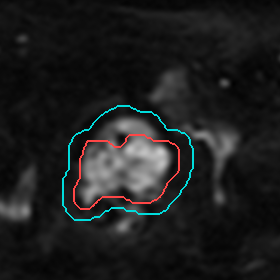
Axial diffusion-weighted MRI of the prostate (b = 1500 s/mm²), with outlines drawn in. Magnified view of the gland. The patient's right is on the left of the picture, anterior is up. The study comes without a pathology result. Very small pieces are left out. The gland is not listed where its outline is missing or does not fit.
The cyan line outlines the prostate. The red line outlines a lesion in the gland on both sides of the midline.